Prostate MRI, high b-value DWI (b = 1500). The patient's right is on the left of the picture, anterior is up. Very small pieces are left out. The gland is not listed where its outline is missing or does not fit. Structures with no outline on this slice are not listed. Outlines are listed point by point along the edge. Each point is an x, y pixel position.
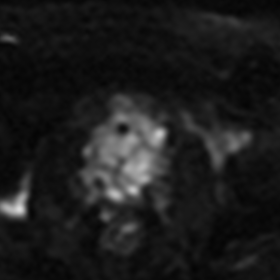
- Prostate: outline 113,81 137,86 157,100 170,101 186,117 186,154 177,163 170,188 158,204 130,219 92,216 73,183 73,146 80,122.
- The lesion (gland on both sides of the midline): outline 132,104 146,104 167,116 176,125 177,137 149,194 127,210 108,210 86,188 82,171 86,159 117,158 137,141 128,124. It takes up about 45% of the gland's cross-section. Relative to the tissue around it, it is markedly hyperintense.